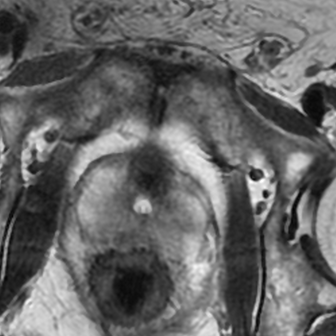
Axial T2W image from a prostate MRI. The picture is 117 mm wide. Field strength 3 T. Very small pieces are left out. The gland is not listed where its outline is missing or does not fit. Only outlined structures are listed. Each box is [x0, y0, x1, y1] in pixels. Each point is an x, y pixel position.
Position of the prostate: box [60, 141, 220, 264]. The central gland is at (143, 198). Position of the periprostatic fat: (194, 152). It lies anterior to and on both sides of the gland, more on the left. In the midline the fat in front of the gland is 9 mm thick. The lesion lies in the left anterior central gland, crossing the midline: (147, 164). It measures 12 x 10 mm. Relative to the tissue around it, it is markedly hypointense.